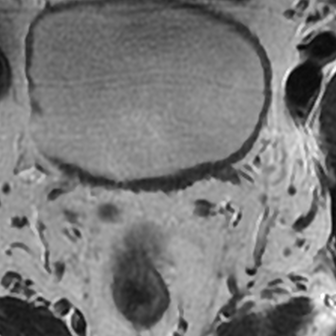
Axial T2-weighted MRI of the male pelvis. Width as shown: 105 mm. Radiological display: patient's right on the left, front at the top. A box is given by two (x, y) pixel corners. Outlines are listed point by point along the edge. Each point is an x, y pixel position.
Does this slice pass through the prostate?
No. The slice is superior to the prostate base.